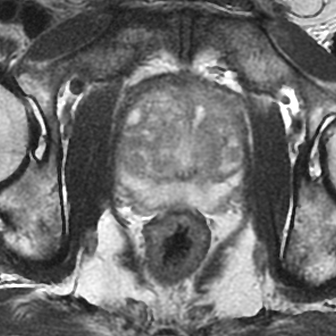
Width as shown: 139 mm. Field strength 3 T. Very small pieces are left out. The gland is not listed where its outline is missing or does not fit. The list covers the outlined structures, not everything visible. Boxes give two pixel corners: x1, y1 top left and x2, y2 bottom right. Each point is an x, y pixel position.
- Axial T2W image from a prostate MRI.
- The prostate gland is at box x1=108 y1=73 x2=256 y2=215.
- The central gland is at (179, 131).
- Periprostatic fat: (211, 62). It is outlined anterior to the prostate. Anterior midline fat thickness: 7 mm.
- Lesion 1 lies in the left central gland: (207, 152). Size on this slice: 25 x 13 mm. Relative to the tissue around it, it is mildly hypointense.
- Lesion 2 is in the right central gland, at (150, 146). Size on this slice: 27 x 24 mm.
- On this slice the prostate is 61 mm wide and 59 mm front to back.